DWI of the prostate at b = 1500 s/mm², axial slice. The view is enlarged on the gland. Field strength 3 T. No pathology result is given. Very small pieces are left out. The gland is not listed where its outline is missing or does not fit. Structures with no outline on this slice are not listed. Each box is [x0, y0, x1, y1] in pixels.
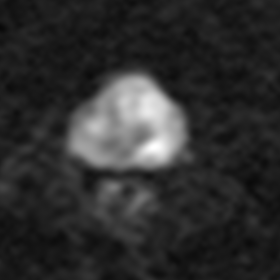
{"prostate": "box [67, 71, 198, 180]", "lesion": "left side of the gland; box [128, 84, 185, 176]; about 35% of the gland's cross-section; hyperintense to the adjacent tissue"}